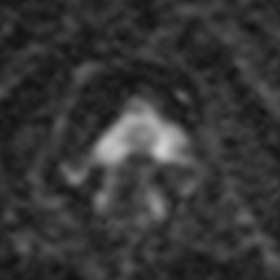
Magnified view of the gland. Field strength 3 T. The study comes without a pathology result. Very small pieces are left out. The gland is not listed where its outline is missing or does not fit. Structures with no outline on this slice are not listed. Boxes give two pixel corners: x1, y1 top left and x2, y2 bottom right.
Prostate MRI, high b-value DWI (b = 1500). The prostate is at box x1=76 y1=84 x2=203 y2=181. The lesion (left posterior gland): box x1=142 y1=124 x2=194 y2=167. Relative to the tissue around it, it is hyperintense.